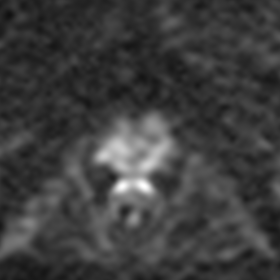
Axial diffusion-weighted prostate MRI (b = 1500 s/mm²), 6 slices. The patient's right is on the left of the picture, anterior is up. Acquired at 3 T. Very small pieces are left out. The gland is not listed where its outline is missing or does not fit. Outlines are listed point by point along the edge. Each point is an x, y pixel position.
Picture 1. The prostate is at outline (145, 100) (177, 109) (188, 132) (183, 160) (151, 185) (97, 180) (85, 160) (94, 120) (105, 109).
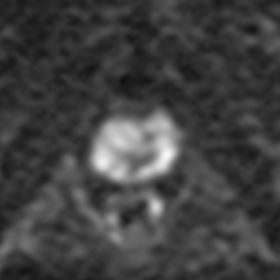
Picture 2. The prostate is at outline (153, 100) (176, 100) (187, 115) (183, 169) (150, 193) (97, 189) (81, 169) (85, 129) (105, 109).
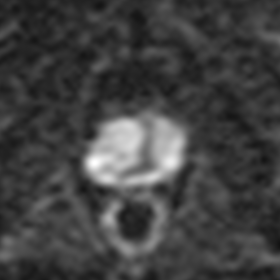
Picture 3. The prostate is at outline (106, 104) (181, 109) (200, 141) (200, 165) (176, 189) (152, 198) (83, 193) (68, 174) (68, 150) (81, 124).
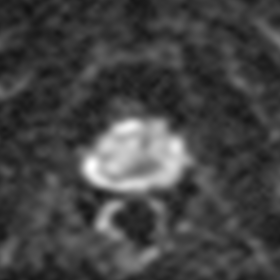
Picture 4. Prostate: outline (123, 104) (167, 104) (182, 119) (196, 137) (189, 183) (137, 202) (97, 202) (78, 191) (72, 146) (92, 122).
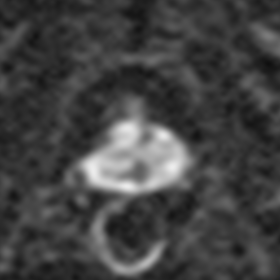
Picture 5. The prostate is at outline (110, 113) (163, 113) (191, 126) (191, 184) (163, 202) (74, 193) (58, 177) (63, 156).
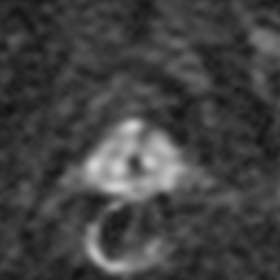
Picture 6. Prostate: outline (121, 108) (172, 122) (187, 137) (192, 177) (173, 210) (120, 211) (72, 177) (72, 159) (95, 120).
- No lesion is outlined on any slice.